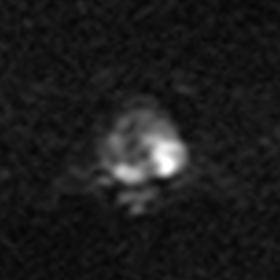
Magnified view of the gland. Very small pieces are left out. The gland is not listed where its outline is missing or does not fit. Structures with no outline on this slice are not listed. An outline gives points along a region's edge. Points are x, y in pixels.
DWI of the prostate at b = 1500 s/mm², axial slice. Position of the prostate gland: outline 136,88 164,93 197,123 198,155 177,189 121,182 97,166 100,124. The lesion is in the left side of the gland, at outline 143,121 165,121 186,134 186,158 169,182 153,173 141,151. It takes up about 25% of the gland's cross-section. Relative to the tissue around it, it is markedly hyperintense.